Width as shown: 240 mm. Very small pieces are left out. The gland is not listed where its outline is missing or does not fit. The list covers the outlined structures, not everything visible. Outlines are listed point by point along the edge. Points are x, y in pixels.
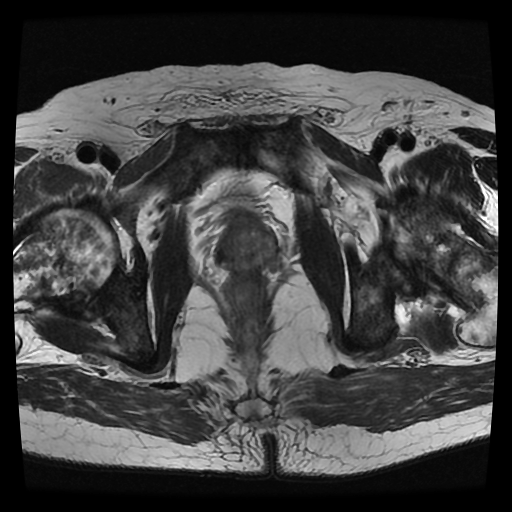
Findings: Prostate MRI, axial T2-weighted image. Prostate gland: outline 236,206 268,217 278,229 285,245 281,278 240,278 214,266 216,239. The periprostatic adipose tissue is at outline 225,166 266,170 286,183 296,205 295,231 300,261 289,263 283,235 272,219 240,204 233,206 225,213 213,239 213,261 223,274 218,290 214,290 189,245 187,201 197,184. It lies anterior to and on both sides of the gland, more on the right. Fat-to-gland area ratio on this slice: about 1.6. The lesion lies in the left side of the gland: outline 262,228 274,232 278,242 280,267 276,275 263,270 255,245 256,231. Size on this slice: 23 x 11 mm. On this slice the prostate is 33 mm wide and 33 mm front to back.